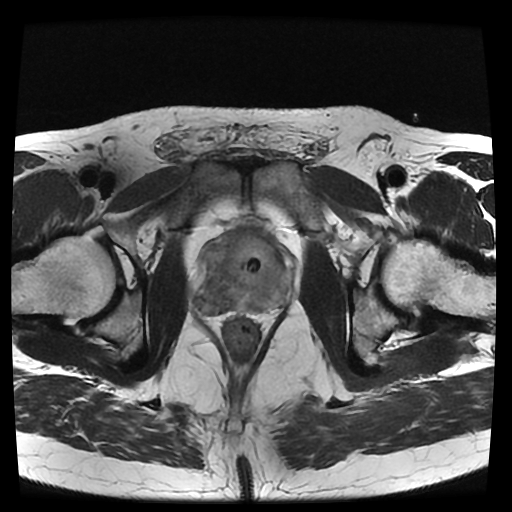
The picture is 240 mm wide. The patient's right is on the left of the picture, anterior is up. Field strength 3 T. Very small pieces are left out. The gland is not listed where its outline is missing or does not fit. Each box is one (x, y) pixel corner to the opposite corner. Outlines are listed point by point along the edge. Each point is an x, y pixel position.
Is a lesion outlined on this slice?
Yes, one.
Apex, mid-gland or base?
Mid-gland.
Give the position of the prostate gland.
Box (187, 224) to (297, 322).
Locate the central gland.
Box (226, 229) to (285, 293).
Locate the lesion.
Box (192, 264) to (246, 316).
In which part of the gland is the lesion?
In the right posterior peripheral zone.
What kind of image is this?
Axial T2W image from a prostate MRI.